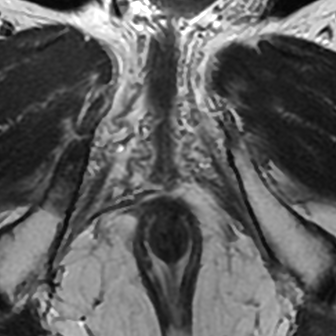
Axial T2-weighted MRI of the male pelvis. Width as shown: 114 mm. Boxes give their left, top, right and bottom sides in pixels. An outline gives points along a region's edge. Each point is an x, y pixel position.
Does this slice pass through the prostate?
The prostate is not on this slice. The slice lies below the apex of the gland.